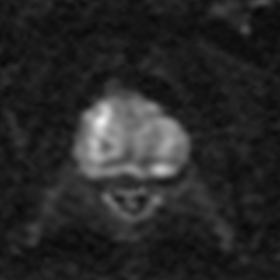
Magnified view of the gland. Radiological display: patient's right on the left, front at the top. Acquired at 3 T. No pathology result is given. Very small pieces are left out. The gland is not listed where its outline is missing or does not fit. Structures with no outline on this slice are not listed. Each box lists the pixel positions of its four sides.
Axial diffusion-weighted MRI of the prostate (b = 1500 s/mm²). Prostate: box left=65, top=82, right=195, bottom=184. The lesion lies in the right side of the gland: box left=79, top=96, right=121, bottom=163. Relative to the tissue around it, it is hyperintense.